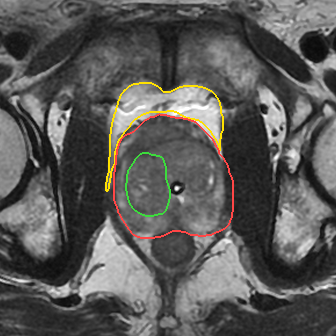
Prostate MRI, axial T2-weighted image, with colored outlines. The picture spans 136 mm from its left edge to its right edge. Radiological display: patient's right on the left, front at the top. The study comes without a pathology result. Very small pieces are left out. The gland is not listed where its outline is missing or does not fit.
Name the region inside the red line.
The prostate.
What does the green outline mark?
A lesion in the right side of the gland.
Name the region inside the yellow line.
The periprostatic fat.
Level: mid-gland. The gland measures 47 mm transverse by 49 mm anteroposterior on this slice.